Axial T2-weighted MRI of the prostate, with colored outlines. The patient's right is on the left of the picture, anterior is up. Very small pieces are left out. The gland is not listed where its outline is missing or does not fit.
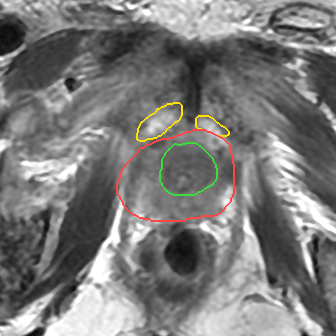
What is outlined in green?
The central gland.
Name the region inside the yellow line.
The periprostatic fat.
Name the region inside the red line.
The prostate.
The slice passes through the prostate at the apex.